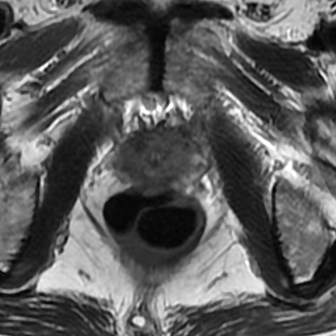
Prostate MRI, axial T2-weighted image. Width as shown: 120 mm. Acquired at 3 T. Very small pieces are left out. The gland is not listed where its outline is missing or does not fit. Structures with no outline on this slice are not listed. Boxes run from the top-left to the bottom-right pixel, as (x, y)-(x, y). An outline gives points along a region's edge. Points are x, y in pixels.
- The prostate gland is at box (109, 125)-(208, 196).
- The periprostatic adipose tissue is at outline (155, 91) (175, 91) (186, 96) (196, 109) (196, 119) (181, 121) (164, 117) (157, 122) (145, 122) (131, 133) (123, 133) (121, 116) (128, 98) (136, 93). It is outlined anterior to the prostate.
- The lesion lies in the anterior gland on both sides of the midline: box (117, 128)-(188, 162). It measures 26 x 10 mm. It takes up about 30% of the gland's cross-section. It is mildly hypointense to the adjacent prostate tissue.